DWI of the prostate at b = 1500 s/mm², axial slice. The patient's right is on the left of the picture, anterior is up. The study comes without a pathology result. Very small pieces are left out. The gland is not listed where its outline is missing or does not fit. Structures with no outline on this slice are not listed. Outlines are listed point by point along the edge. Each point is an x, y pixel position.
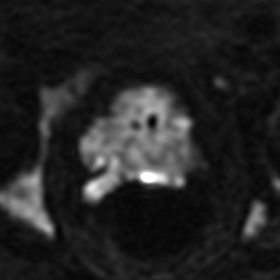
- The lesion lies in the prostate region, across the midline: outline (136, 162) (154, 168) (164, 177) (172, 180) (173, 188) (149, 195) (138, 194) (129, 188) (123, 182) (123, 169).